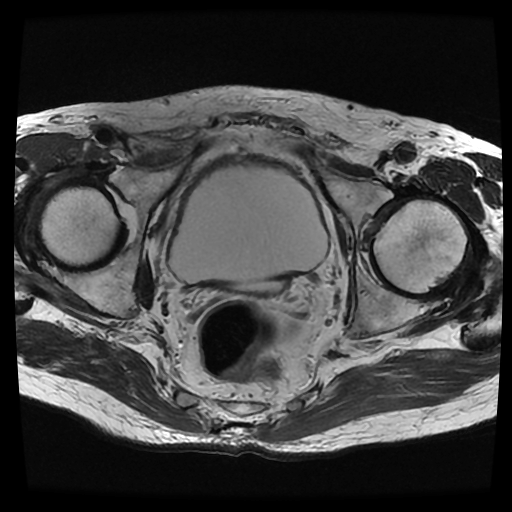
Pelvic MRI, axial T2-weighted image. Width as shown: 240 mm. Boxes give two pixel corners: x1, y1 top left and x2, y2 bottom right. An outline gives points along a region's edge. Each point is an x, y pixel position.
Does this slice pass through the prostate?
This slice does not pass through the prostate. The slice lies above the base of the gland.